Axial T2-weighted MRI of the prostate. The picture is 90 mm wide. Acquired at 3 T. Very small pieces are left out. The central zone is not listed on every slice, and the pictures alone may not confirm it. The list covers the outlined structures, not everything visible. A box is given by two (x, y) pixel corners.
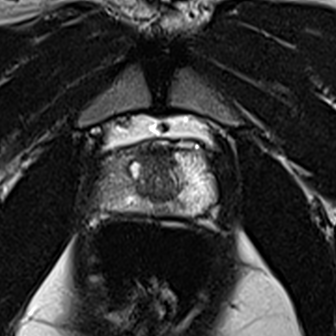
{"peripheral zone (PZ)": "right box (99, 152)-(147, 214); left box (177, 152)-(214, 214)", "transition zone (TZ)": "box (129, 152)-(179, 202)", "anterior fibromuscular stroma": "box (133, 146)-(172, 152)", "gland size": "31 x 18 mm (transverse x anteroposterior)", "transition zone share": "about 35% of the gland's area", "peripheral zone signal": "hyperintense to the transition zone"}